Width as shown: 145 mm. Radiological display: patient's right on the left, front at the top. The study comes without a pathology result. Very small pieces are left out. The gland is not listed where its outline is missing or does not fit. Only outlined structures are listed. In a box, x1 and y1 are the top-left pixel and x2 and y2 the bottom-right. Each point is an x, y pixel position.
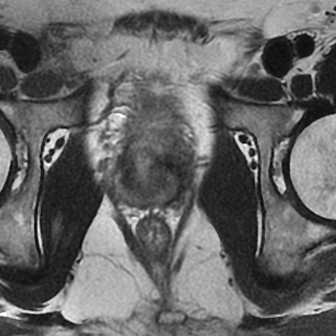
T2-weighted prostate MRI, transverse slice. Level: mid-gland. Position of the prostate: box x1=108 y1=98 x2=203 y2=214. Periprostatic adipose tissue: (109, 102). It is outlined anterior to and on both sides of the prostate. Fat-to-gland area ratio on this slice: about 0.8. The lesion (left side of the gland): box x1=147 y1=136 x2=201 y2=195. Size on this slice: 29 x 20 mm. Relative to the tissue around it, it is mildly hypointense.